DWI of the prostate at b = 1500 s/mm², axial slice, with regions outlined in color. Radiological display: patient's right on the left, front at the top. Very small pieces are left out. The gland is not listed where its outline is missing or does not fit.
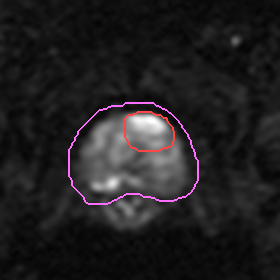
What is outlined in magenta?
The prostate.
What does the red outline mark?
A lesion in the left anterior gland, crossing the midline.
The lesion is markedly hyperintense to the adjacent prostate tissue.